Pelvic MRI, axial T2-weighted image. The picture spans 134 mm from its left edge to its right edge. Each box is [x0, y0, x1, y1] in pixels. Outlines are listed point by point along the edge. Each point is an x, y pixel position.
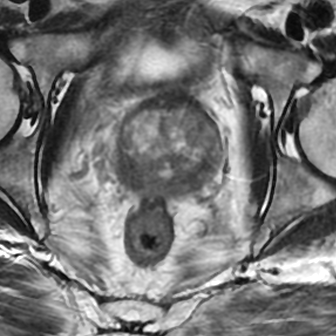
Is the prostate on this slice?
Yes.
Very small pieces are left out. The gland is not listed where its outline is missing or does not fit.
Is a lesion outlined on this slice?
Yes, one.
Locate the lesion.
(131, 171).
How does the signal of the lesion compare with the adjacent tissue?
Hypointense.
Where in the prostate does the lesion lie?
In the right posterior gland.
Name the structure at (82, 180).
The periprostatic fat.
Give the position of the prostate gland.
(163, 147).